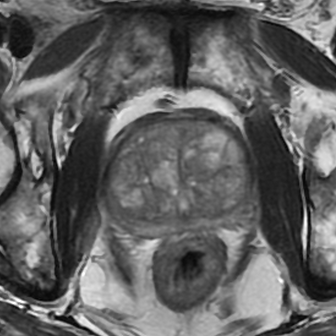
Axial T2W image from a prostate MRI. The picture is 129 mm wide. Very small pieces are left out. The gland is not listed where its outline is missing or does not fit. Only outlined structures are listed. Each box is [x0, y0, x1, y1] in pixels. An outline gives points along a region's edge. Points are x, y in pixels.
- Position of the prostate: box [100, 106, 263, 237].
- Central gland: box [110, 118, 252, 226].
- Periprostatic adipose tissue: outline 153,84 167,84 183,90 213,88 223,91 243,112 245,124 209,106 182,106 139,118 122,128 102,148 107,121 134,94. It is outlined anterior to the prostate, on both sides of the midline, more on the right. In the midline the fat in front of the gland is 6 mm thick.
- This slice has no outlined lesion.
- The central gland makes up about 70% of the gland's cross-section.